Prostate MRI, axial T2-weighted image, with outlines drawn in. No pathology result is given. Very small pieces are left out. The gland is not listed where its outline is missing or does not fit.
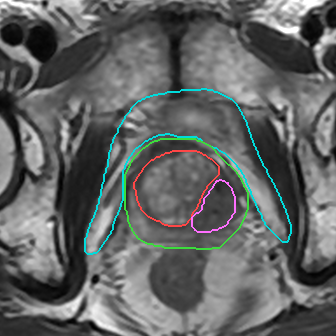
The red line outlines the central gland. The cyan line outlines the periprostatic adipose tissue. Outlined in green: the prostate gland. Magenta: a lesion in the left posterior peripheral zone.
Relative to the tissue around it, the lesion is hypointense.